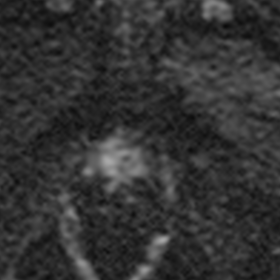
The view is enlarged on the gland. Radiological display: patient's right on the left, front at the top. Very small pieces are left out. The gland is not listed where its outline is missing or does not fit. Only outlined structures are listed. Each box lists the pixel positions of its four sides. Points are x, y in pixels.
{"study": "Prostate MRI, high b-value DWI (b = 1500)", "prostate gland": "box left=80, top=114, right=169, bottom=199", "lesion": "left posterior gland; (139, 172)"}